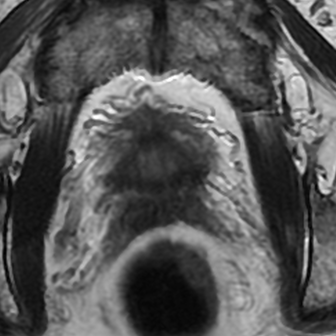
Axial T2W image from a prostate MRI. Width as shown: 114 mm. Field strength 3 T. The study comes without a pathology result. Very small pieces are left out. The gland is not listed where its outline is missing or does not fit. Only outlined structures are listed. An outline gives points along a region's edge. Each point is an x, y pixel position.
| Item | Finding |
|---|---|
| Prostate | outline 131,114 165,119 210,139 220,168 199,216 135,228 110,200 112,136 |
| Periprostatic fat | outline 132,68 157,76 172,72 205,76 231,99 262,195 272,260 246,245 203,231 202,214 213,203 222,180 217,140 180,115 146,110 118,114 108,128 109,164 101,178 102,201 128,233 127,239 92,270 80,289 51,289 54,231 61,220 55,159 62,118 98,90 109,74; anterior to and on both sides of the gland; 13 mm thick in the anterior midline |
| Lesion | prostate region, across the midline; outline 203,172 207,172 206,182 193,197 192,209 181,216 158,221 136,221 126,216 123,184 149,184 164,191; 31 x 14 mm; about 25% of the gland's cross-section |